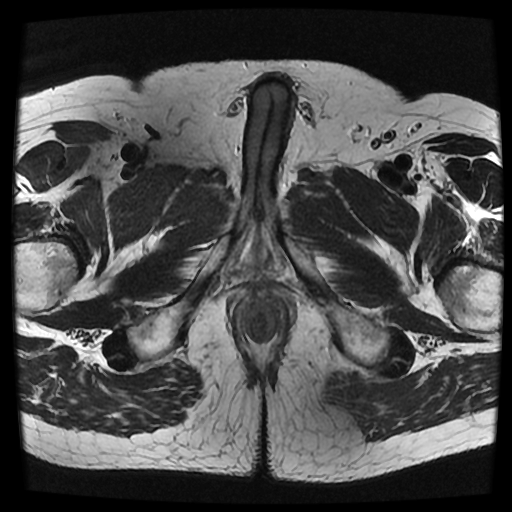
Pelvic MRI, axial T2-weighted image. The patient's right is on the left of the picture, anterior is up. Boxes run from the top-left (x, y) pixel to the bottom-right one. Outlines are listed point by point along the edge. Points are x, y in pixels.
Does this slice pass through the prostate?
No. The slice is inferior to the prostate apex.